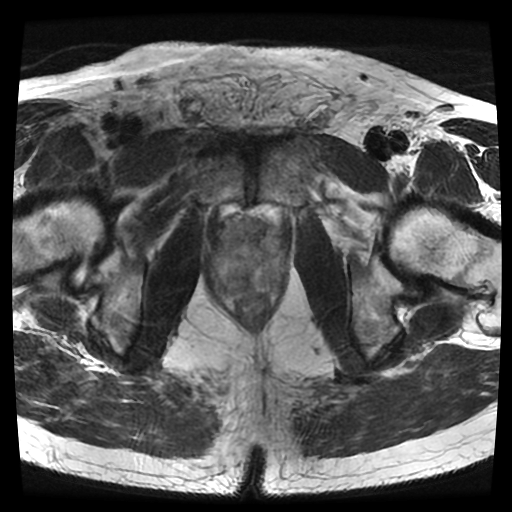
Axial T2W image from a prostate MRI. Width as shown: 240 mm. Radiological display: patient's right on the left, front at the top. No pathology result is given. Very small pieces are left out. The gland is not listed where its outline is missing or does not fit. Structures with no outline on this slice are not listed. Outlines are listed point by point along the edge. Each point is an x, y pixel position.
- This slice is at the apex.
- Position of the prostate: outline 232,209 260,212 290,229 289,266 277,292 231,296 210,275 209,232.
- Periprostatic fat: outline 230,196 238,196 251,203 265,199 280,200 285,204 286,213 283,217 272,217 249,208 219,212 219,201. It lies anterior to the gland.
- The lesion (anterior gland on both sides of the midline): outline 234,214 250,214 279,226 285,233 281,254 279,256 265,254 253,244 218,249 215,246 216,234 226,220. It measures 33 x 19 mm. It takes up about 35% of the gland's cross-section.
- The gland measures 38 mm transverse by 40 mm anteroposterior on this slice.